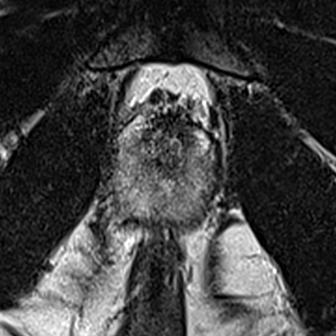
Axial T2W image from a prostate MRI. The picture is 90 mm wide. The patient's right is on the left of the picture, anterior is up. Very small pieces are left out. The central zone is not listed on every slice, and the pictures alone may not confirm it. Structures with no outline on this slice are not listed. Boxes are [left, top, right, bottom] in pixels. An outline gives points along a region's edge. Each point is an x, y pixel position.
Peripheral zone: right part box [115, 118, 159, 215]; left part outline 194,129 200,129 212,141 217,159 217,185 208,196 206,211 197,222 191,222 187,214 175,204 172,195 182,180 202,161 202,145. The transition zone is at box [143, 129, 200, 183]. Position of the anterior fibromuscular stroma: outline 153,118 176,118 182,120 191,129 193,136 178,129 160,127 154,123. The transition zone makes up about 30% of the gland's cross-section. The peripheral zone has higher T2 signal than the transition zone.